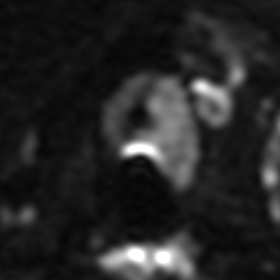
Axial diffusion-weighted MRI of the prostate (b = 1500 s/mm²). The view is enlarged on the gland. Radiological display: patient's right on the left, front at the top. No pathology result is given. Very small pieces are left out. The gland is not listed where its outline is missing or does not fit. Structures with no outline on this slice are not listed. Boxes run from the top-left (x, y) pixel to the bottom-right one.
The prostate is at box (99, 70) to (201, 189). The lesion lies in the left side of the gland, crossing the midline: box (125, 83) to (192, 176). It takes up about 45% of the gland's cross-section. It is markedly hyperintense to the adjacent prostate tissue.